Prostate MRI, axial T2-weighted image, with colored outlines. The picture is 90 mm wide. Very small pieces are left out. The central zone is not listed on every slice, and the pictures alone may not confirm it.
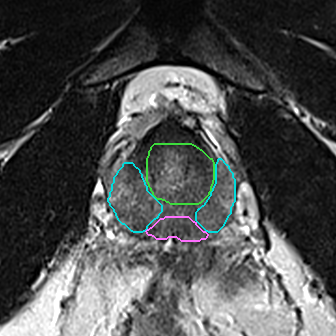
{"magenta": "central zone", "cyan": "peripheral zone", "green": "transition zone (TZ)"}